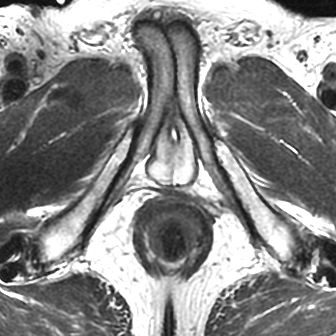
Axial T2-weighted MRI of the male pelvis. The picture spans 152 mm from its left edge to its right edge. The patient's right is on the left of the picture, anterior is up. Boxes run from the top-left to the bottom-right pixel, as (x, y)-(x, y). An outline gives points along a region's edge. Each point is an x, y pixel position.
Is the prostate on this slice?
No. The slice lies below the apex of the gland.